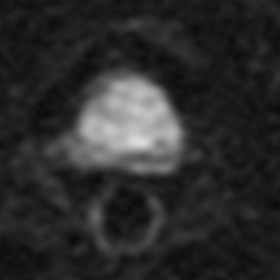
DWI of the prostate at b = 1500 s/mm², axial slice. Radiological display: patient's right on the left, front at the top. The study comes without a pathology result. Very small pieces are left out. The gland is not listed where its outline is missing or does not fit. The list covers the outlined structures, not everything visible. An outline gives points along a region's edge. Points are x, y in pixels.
- Position of the prostate gland: outline 104,57 134,57 180,93 186,119 168,154 147,164 117,164 71,136 75,85.
- The lesion is in the gland on both sides of the midline, at outline 118,71 138,71 158,86 158,109 133,113 154,134 154,148 148,154 105,150 76,135 75,120 82,102 117,110 131,108 106,95 106,82. It takes up about 50% of the gland's cross-section. Relative to the tissue around it, it is hyperintense.